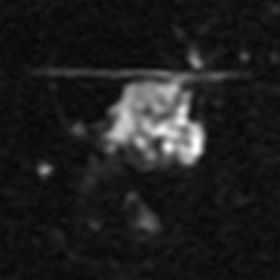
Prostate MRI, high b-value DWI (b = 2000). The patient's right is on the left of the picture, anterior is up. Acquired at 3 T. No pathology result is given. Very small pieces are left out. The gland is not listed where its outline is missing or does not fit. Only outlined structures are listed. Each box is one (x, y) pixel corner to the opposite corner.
The lesion (prostate region, left of the midline): box (144, 91) to (211, 164).